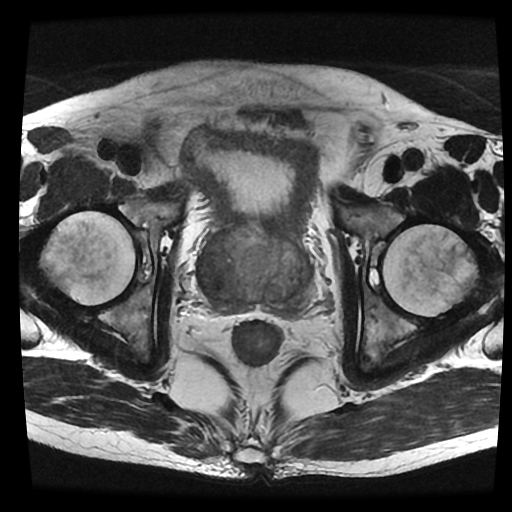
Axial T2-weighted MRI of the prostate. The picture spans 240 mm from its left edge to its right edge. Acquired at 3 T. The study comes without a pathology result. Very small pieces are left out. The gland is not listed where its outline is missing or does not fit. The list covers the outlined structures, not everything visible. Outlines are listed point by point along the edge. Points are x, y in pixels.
Findings: Level: base. Prostate: outline 239,219 281,235 306,258 312,282 302,295 286,305 253,308 201,296 194,273 198,243. The lesion (right side of the gland): outline 203,247 218,252 229,265 230,284 222,292 208,292 200,282 197,259. Size on this slice: 22 x 15 mm. Relative to the tissue around it, it is hypointense. On this slice the prostate is 54 mm wide and 41 mm front to back.